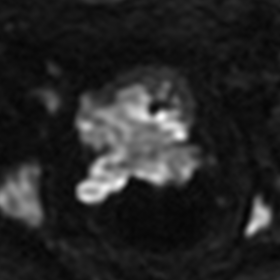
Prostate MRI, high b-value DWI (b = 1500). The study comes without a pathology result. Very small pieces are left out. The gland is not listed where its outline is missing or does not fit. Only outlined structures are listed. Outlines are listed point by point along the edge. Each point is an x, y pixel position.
Lesion 1 is in the prostate region, mostly right of the midline, in 2 parts on this slice, at outline (94, 153) (104, 153) (112, 167) (128, 171) (129, 188) (119, 200) (91, 207) (75, 200) (72, 191) (78, 169); outline (160, 156) (167, 159) (173, 169) (173, 191) (167, 195) (152, 195) (132, 173) (132, 166) (155, 165). Lesion 2 is in the prostate region, across the midline, at outline (135, 90) (152, 91) (155, 111) (174, 108) (182, 112) (188, 121) (188, 140) (151, 138) (135, 120) (124, 114) (120, 108) (120, 97).